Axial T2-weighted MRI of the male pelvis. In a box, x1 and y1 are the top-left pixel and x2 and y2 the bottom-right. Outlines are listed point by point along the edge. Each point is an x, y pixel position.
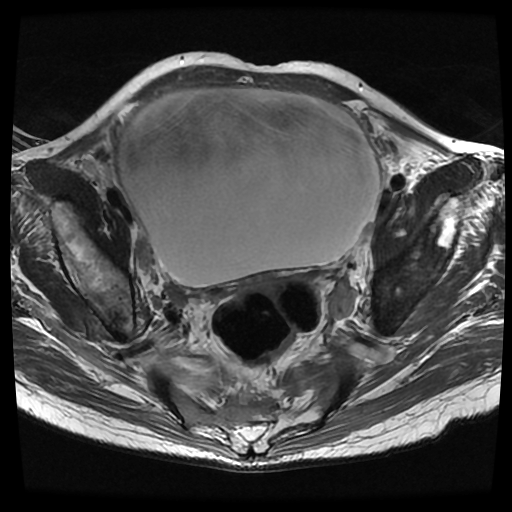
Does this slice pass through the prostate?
No. The slice is superior to the prostate base.